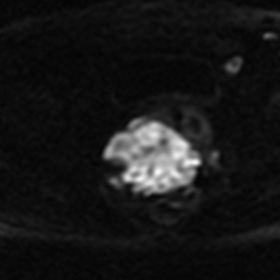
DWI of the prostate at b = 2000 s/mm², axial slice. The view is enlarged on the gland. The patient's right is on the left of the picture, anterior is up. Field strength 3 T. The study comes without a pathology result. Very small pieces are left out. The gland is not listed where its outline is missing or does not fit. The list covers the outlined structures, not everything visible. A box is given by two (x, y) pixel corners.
The prostate gland is at box (95, 92)-(216, 206). The lesion is in the gland on both sides of the midline, at box (100, 115)-(198, 197). It takes up about 55% of the gland's cross-section.